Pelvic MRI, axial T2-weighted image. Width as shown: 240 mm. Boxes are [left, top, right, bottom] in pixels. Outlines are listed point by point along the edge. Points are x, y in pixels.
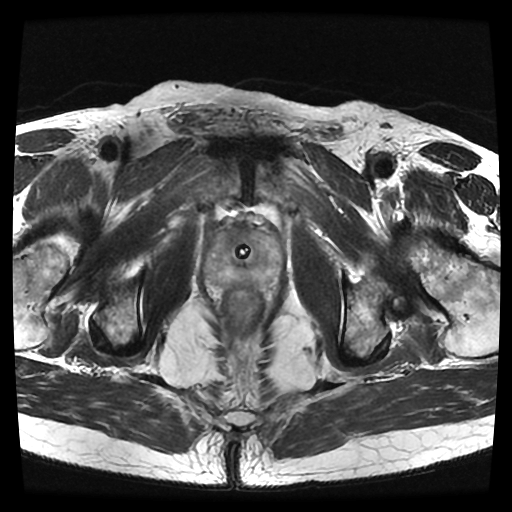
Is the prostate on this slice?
Yes.
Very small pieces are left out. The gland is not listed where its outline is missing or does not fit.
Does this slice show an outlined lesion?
Yes, one.
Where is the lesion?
Outline 235,220 250,221 255,225 254,243 238,241 232,249 226,249 227,231.
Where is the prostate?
Outline 239,214 262,217 279,236 283,271 264,294 249,289 217,291 200,277 209,231.
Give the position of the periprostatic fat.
Outline 212,201 218,201 228,206 247,205 267,201 280,208 285,220 285,232 280,233 268,221 252,215 240,215 228,220 213,221 210,214 210,203.
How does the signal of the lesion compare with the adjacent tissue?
Hypointense.
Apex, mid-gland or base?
Apex.
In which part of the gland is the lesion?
In the anterior gland on both sides of the midline.